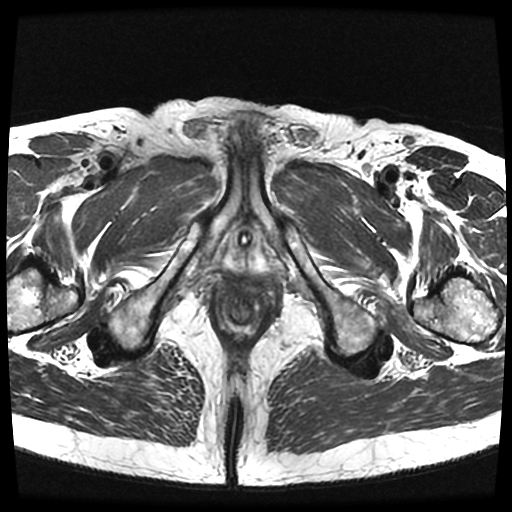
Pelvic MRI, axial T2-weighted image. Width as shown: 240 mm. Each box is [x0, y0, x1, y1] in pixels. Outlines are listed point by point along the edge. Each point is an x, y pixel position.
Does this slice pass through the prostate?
The prostate is not on this slice. The slice lies below the apex of the gland.